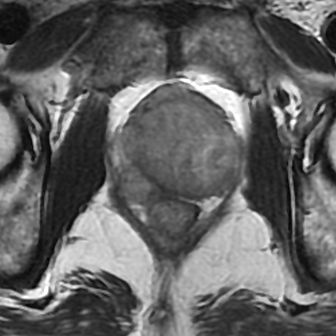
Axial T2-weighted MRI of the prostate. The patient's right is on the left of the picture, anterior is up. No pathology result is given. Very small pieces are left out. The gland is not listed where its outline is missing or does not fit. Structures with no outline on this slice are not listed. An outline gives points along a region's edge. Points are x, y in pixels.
Level: mid-gland. Prostate: outline 162,83 196,87 236,118 245,168 236,190 220,199 172,201 153,217 136,219 114,193 110,140 130,106. Position of the periprostatic adipose tissue: outline 184,66 201,66 223,74 244,90 255,111 253,153 243,131 224,108 201,91 178,84 163,84 147,92 131,108 112,138 107,138 110,102 117,90 136,78 159,77. It lies anterior to and on both sides of the gland. The lesion lies in the right side of the gland: outline 130,116 139,116 151,158 166,160 178,175 177,191 162,188 154,209 133,208 118,186 118,174 135,160 122,150 122,126. It is mildly hypointense to the adjacent prostate tissue.